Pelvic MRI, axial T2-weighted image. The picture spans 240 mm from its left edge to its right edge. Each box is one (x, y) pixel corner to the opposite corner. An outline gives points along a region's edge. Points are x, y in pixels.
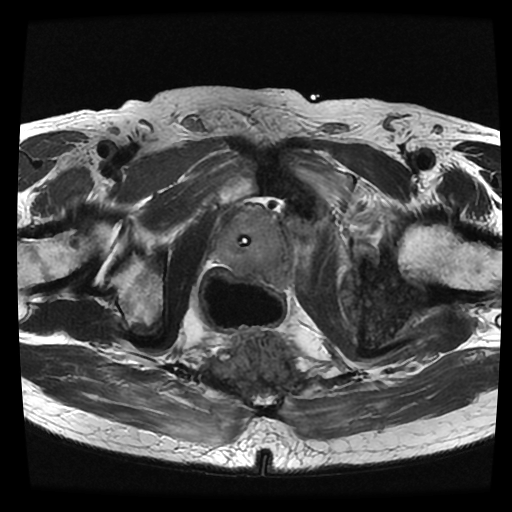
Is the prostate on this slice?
Yes.
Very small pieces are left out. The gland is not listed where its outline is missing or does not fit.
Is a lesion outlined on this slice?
Yes, one.
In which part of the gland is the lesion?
In the left side of the gland.
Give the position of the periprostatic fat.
Box (243, 197) to (285, 213).
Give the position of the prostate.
Box (210, 206) to (293, 287).
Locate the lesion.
Box (235, 210) to (289, 283).
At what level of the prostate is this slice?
Mid-gland.